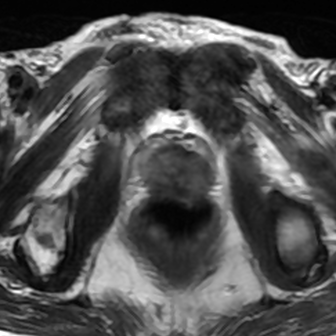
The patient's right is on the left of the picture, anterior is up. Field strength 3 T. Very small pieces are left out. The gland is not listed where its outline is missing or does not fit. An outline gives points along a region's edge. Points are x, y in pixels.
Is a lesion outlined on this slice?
Yes, one.
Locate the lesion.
Outline (192, 155) (199, 155) (212, 170) (213, 189) (206, 196) (175, 191) (181, 163).
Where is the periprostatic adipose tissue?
Outline (156, 106) (181, 106) (200, 124) (229, 143) (232, 192) (227, 215) (220, 214) (221, 183) (216, 158) (182, 135) (159, 135) (143, 147) (137, 168) (140, 202) (129, 215) (123, 212) (112, 185) (115, 160) (125, 132) (137, 127) (144, 115).
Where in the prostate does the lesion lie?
In the left side of the gland.
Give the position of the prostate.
Outline (162, 141) (186, 141) (210, 157) (219, 178) (213, 200) (184, 200) (141, 183) (139, 157).
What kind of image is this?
Axial T2-weighted MRI of the prostate.